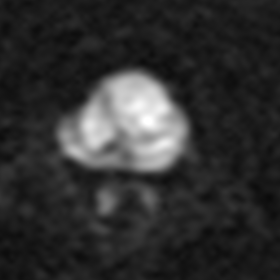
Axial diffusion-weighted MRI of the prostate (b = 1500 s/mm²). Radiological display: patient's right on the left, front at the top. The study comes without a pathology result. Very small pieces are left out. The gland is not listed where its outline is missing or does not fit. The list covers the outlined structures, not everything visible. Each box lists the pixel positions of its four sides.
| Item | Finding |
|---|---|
| Prostate | box left=58, top=67, right=198, bottom=180 |
| Lesion | gland on both sides of the midline; box left=80, top=75, right=180, bottom=167; about 55% of the gland's cross-section |